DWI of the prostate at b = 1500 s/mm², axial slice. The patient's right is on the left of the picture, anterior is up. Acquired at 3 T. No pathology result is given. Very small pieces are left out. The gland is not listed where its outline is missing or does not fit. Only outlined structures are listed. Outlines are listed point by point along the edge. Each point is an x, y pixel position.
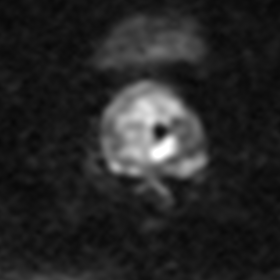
{"prostate": "outline 143,68 168,72 180,90 210,113 217,135 213,188 117,188 97,175 90,106 116,76", "lesion": "left posterior gland, crossing the midline; outline 160,125 188,130 188,154 176,170 141,170 140,142; hyperintense to the adjacent tissue"}